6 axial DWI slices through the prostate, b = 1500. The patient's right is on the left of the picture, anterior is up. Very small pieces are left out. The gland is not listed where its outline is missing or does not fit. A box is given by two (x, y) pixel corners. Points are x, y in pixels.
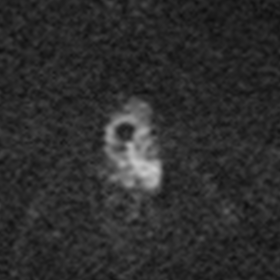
Picture 1. Prostate: box (95, 107)-(170, 197). The lesion (left posterior gland): (146, 171).
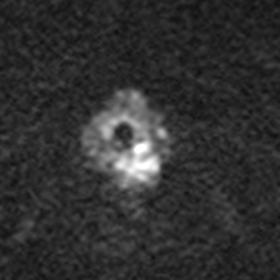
Picture 2. Position of the prostate: box (75, 87)-(178, 204). The lesion (left posterior gland, crossing the midline): box (105, 134)-(163, 192).
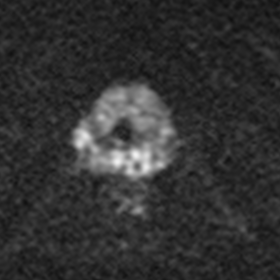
Picture 3. The prostate is at box (73, 77)-(183, 177). The lesion (posterior gland on both sides of the midline, in 2 parts on this slice): (87, 139); (140, 154).
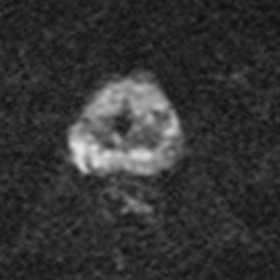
Picture 4. Prostate: box (63, 74)-(190, 177). The lesion lies in the right posterior gland, crossing the midline: (87, 151).
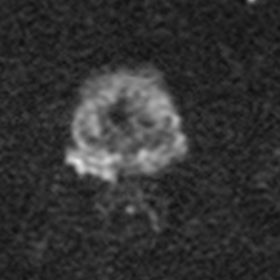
Picture 5. Position of the prostate: box (68, 69)-(185, 177).
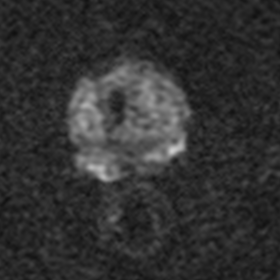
Picture 6. Position of the prostate: box (63, 64)-(193, 174).
- The prostate has its largest area on picture 6.
- The lesion: posterior gland on both sides of the midline, outlined on pictures 1 to 4, largest on picture 2; markedly hyperintense to the adjacent tissue on picture 2.